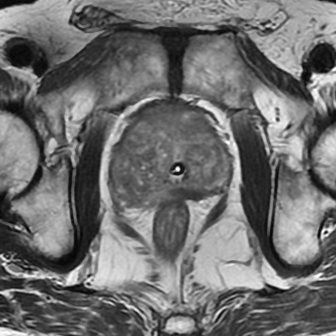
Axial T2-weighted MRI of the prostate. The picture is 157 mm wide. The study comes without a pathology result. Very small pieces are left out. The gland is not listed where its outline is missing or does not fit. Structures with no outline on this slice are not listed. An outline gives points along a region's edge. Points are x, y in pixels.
The prostate is at outline 158,99 198,103 226,126 237,160 236,184 210,208 130,210 118,206 111,195 110,144 136,108. Lesion 1 (anterior gland on both sides of the midline): outline 164,105 180,105 200,112 215,124 214,132 210,136 171,141 142,120 146,110. It measures 35 x 17 mm. Relative to the tissue around it, it is mildly hypointense. Lesion 2 lies in the left posterior gland, crossing the midline: outline 178,184 197,185 211,191 211,197 205,203 196,204 171,204 164,202 164,193 170,187. It measures 23 x 9 mm. It is hypointense to the adjacent prostate tissue. The gland measures 60 mm transverse by 51 mm anteroposterior on this slice.